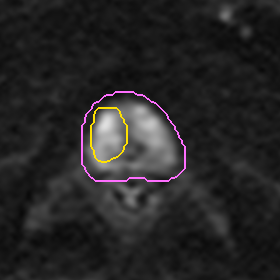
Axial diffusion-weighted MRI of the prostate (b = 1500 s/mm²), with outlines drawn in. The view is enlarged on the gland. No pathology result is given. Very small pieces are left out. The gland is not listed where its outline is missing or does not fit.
Magenta: the prostate. Yellow: a lesion in the right side of the gland.
Relative to the tissue around it, the lesion is hyperintense.